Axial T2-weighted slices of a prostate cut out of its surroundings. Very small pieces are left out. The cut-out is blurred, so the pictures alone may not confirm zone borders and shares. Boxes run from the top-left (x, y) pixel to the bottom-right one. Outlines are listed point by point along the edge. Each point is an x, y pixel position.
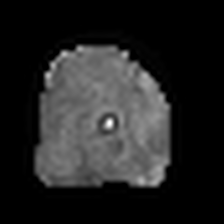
Picture 1. The central gland is at box (35, 46) to (170, 187).
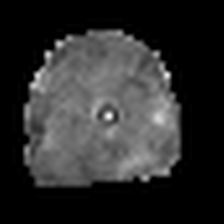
Picture 2. Position of the peripheral zone (PZ): outline 178,121 181,126 180,159 168,176 150,176 150,168 159,163 170,147 171,126.
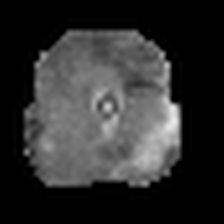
Picture 3. Position of the peripheral zone (PZ): outline 170,103 181,109 181,155 170,174 143,187 110,180 133,163 145,136 159,122 160,111.
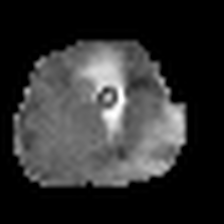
Picture 4. The peripheral zone (PZ) is at outline 170,103 181,103 186,108 186,141 175,164 163,176 147,181 122,187 94,185 120,161 138,153.
About 90% of the outlined gland is central gland. About 10% of the outlined gland is peripheral zone.